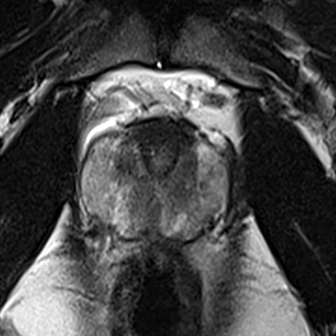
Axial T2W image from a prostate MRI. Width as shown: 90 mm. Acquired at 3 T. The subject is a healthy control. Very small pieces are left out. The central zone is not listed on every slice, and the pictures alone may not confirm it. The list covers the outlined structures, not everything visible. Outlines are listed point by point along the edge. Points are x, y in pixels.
- Peripheral zone (PZ): right part outline 103,137 119,138 119,166 137,179 130,191 130,206 134,214 150,221 138,230 109,226 82,202 78,175 83,156; left part outline 208,141 218,149 227,167 227,202 205,232 175,238 156,228 154,223 170,221 195,209 205,151 201,143.
- The transition zone is at outline 151,131 181,134 204,149 195,181 140,179 118,166 120,141.
- The central zone is at outline 148,179 197,182 199,198 193,212 156,223 140,219 130,207 130,192 140,180.
- Position of the anterior fibromuscular stroma (AFMS): outline 151,124 185,124 197,132 201,140 192,141 170,132 146,132 128,141 120,139 130,128 143,128.
- The peripheral zone is hyperintense to the transition zone.